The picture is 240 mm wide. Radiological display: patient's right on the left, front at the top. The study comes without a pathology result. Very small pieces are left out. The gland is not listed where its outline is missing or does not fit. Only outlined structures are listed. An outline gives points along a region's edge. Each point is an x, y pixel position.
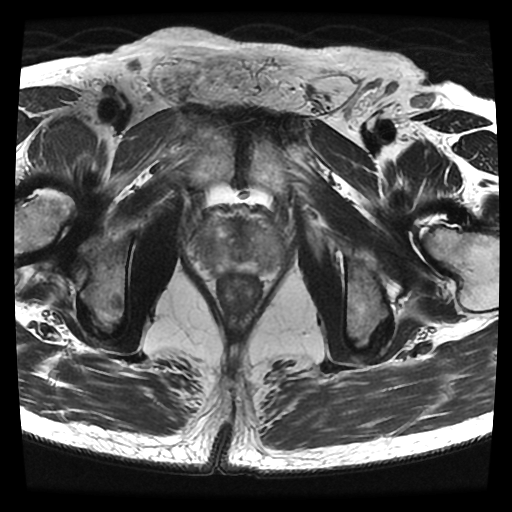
Axial T2W image from a prostate MRI. The slice passes through the prostate at the mid-gland. Prostate gland: outline (221, 202) (270, 206) (292, 244) (285, 267) (269, 276) (213, 276) (201, 268) (190, 254) (190, 228) (203, 211). The periprostatic adipose tissue is at outline (218, 181) (228, 181) (237, 190) (259, 187) (272, 191) (277, 195) (277, 203) (274, 206) (257, 203) (207, 205) (206, 193). It lies anterior to the gland. Anterior midline fat thickness: 7 mm. Lesion 1 is in the right side of the gland, at outline (204, 229) (219, 230) (222, 260) (218, 266) (208, 266) (195, 251) (196, 235). Size on this slice: 18 x 13 mm. Lesion 2 is in the left posterior gland, at outline (260, 229) (277, 232) (286, 245) (284, 263) (270, 271) (260, 270) (253, 255) (254, 238). Size on this slice: 20 x 16 mm. On this slice the prostate is 47 mm wide and 34 mm front to back.